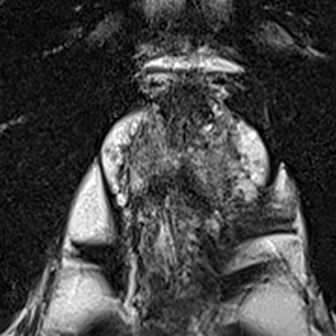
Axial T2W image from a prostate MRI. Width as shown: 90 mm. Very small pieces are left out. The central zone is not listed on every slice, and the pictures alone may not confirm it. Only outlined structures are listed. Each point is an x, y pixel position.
Position of the peripheral zone (PZ): (216, 162).